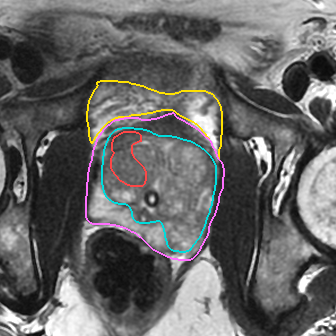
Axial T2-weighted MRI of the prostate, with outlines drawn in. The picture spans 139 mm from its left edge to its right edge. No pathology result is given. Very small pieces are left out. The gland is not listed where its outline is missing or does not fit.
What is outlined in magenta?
The prostate.
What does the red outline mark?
A lesion in the right anterior central gland.
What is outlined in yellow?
The periprostatic adipose tissue.
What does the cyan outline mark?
The central gland.
Level: mid-gland. The lesion is mildly hypointense to the adjacent prostate tissue. On this slice the prostate is 56 mm wide and 60 mm front to back.